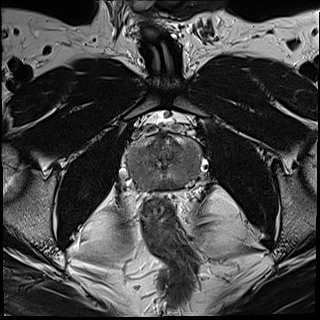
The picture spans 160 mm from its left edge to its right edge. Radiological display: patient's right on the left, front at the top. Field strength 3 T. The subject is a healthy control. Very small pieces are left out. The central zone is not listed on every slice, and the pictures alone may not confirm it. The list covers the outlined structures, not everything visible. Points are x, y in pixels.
Axial T2-weighted MRI of the prostate. The peripheral zone lies on both sides: on the right at (144, 174); on the left at (187, 171). Transition zone: (166, 153). Anterior fibromuscular stroma (AFMS): (162, 135). On this slice the prostate is 36 mm wide and 29 mm front to back. About 25% of the gland's area here is transition zone.